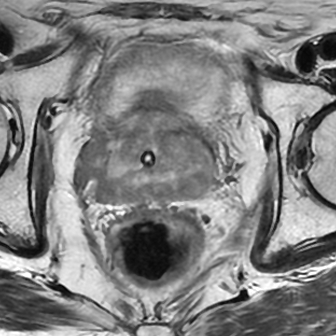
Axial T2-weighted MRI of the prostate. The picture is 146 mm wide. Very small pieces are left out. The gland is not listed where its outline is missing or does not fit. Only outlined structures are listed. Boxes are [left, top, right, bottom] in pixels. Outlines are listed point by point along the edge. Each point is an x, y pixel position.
- The prostate is at box [71, 106, 226, 207].
- The periprostatic fat appears in 2 pieces: outline 73,102 85,103 88,106 93,116 93,124 92,129 82,138 74,151 72,170 68,178 69,193 66,193 53,183 52,162 57,132; outline 237,79 245,83 272,165 269,185 251,209 228,180 225,149 214,131 225,120. It is outlined on both sides of the prostate.
- The lesion (gland on both sides of the midline, in 2 parts on this slice): box [73, 134, 110, 202]; box [159, 128, 214, 200]. It occupies about 35% of the gland on this slice.